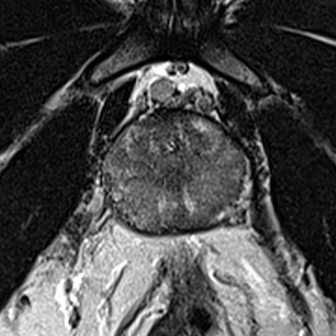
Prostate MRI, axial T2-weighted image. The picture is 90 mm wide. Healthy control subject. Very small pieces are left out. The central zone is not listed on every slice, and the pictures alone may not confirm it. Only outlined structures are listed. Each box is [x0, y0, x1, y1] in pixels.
The peripheral zone (PZ) lies on both sides: on the right at box [104, 126, 166, 227]; on the left at box [186, 119, 244, 220]. Position of the transition zone (TZ): box [140, 128, 207, 190]. The anterior fibromuscular stroma is at box [142, 110, 194, 128]. About 30% of the gland's area here is transition zone.